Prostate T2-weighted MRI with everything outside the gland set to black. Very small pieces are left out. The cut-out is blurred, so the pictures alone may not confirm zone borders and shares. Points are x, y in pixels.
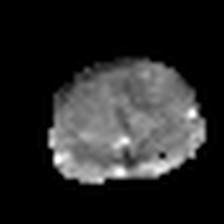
Picture 1. The peripheral zone is at (72, 164).
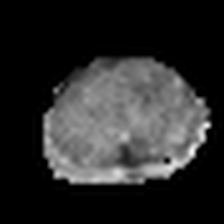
Picture 2. The peripheral zone is at (61, 161).
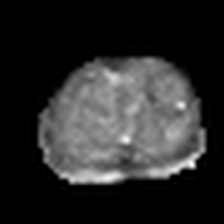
Picture 3. Peripheral zone: (131, 168).
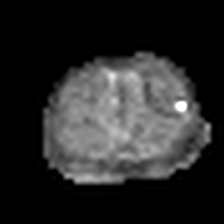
Picture 4. The peripheral zone is at (82, 171).
Summary: The central gland accounts for about 80% of the outlined gland volume.